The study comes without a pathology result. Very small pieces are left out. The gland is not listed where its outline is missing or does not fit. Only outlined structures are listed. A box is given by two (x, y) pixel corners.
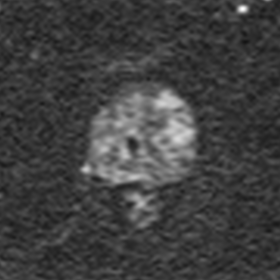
Findings: Axial diffusion-weighted MRI of the prostate (b = 1500 s/mm²). Prostate gland: box (72, 74)-(206, 196). The lesion (left side of the gland): box (147, 84)-(197, 152). Relative to the tissue around it, it is hyperintense.